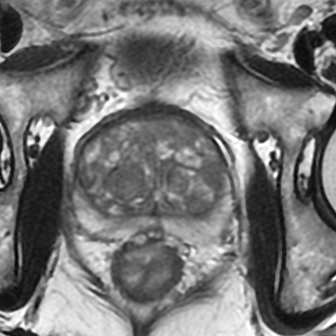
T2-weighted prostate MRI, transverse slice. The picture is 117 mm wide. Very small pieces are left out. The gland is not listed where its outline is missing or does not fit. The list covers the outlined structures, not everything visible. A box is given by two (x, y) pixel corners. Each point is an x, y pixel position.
- This slice is at the mid-gland.
- Prostate gland: box (70, 107)-(240, 244).
- Central gland: (159, 165).
- Periprostatic fat: (149, 94). It is outlined anterior to and on both sides of the prostate. Anterior midline fat thickness: 6 mm. Its area is about 0.2 times that of the gland on this slice.
- The lesion is in the left anterior central gland, at (170, 133). It measures 18 x 10 mm.
- The gland measures 59 mm transverse by 48 mm anteroposterior on this slice.